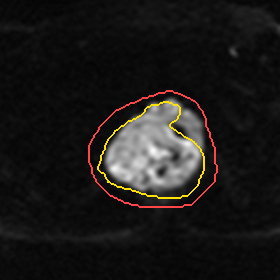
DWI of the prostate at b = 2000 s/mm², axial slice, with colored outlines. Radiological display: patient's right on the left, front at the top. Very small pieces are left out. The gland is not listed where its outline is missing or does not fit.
- The red line outlines the prostate gland.
- The yellow line outlines a lesion in the gland on both sides of the midline.